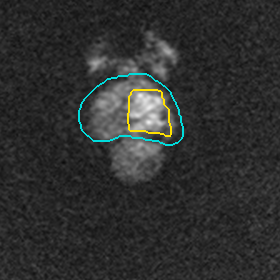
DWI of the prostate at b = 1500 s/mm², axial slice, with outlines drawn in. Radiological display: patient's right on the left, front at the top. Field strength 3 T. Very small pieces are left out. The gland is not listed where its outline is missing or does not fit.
{"cyan": "prostate gland", "yellow": "a lesion in the left side of the gland"}